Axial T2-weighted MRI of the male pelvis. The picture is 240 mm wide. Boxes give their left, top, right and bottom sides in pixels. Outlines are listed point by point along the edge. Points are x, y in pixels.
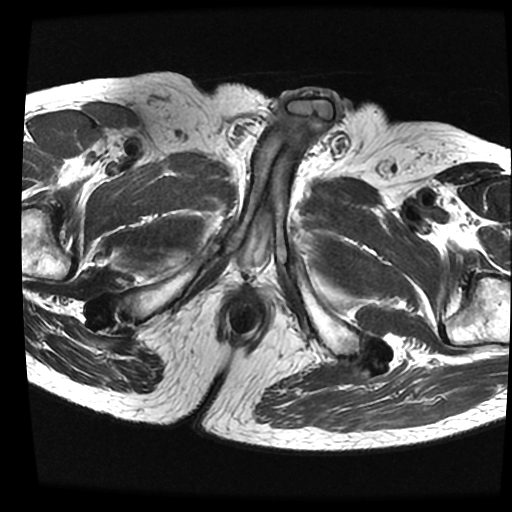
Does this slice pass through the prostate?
The prostate is not on this slice. The slice lies below the apex of the gland.